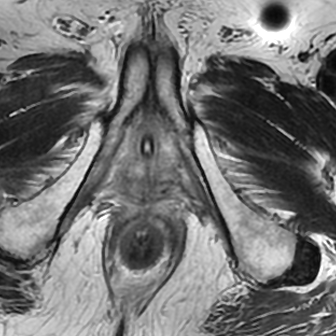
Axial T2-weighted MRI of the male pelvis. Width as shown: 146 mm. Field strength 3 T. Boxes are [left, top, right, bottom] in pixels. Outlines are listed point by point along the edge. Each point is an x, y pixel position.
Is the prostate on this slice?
This slice does not pass through the prostate. The slice lies below the apex of the gland.